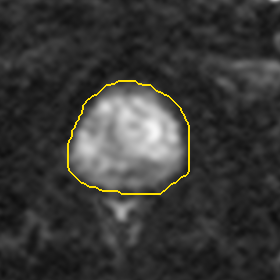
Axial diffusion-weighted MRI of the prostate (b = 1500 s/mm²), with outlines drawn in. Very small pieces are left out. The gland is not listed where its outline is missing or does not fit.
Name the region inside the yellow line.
The prostate gland.